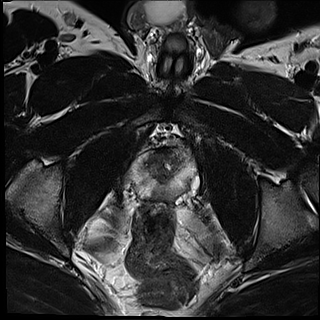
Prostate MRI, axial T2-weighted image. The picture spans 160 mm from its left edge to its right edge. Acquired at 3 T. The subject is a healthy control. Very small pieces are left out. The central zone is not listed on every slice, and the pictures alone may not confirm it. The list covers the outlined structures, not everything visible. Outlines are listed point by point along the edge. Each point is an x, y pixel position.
- Position of the peripheral zone: outline 176,149 185,151 195,159 195,174 188,188 177,197 173,197 164,188 157,188 152,195 145,198 139,197 130,179 130,169 133,160 142,153 152,150 151,157 146,162 146,166 158,181 166,182 175,177 183,168 183,158.
- Transition zone: outline 153,153 178,153 183,157 183,167 175,177 166,182 159,182 147,168 147,162.
- Anterior fibromuscular stroma (AFMS): outline 158,149 172,149 175,152 168,152 164,154 154,153.
- The peripheral zone has higher T2 signal than the transition zone.